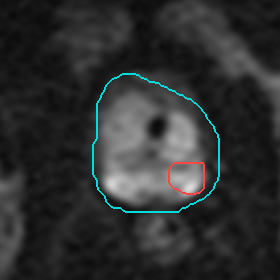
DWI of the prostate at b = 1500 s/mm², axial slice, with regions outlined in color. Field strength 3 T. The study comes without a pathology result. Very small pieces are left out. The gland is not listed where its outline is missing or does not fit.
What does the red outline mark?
A lesion in the left posterior gland.
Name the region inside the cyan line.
The prostate gland.
The lesion is hyperintense to the adjacent prostate tissue.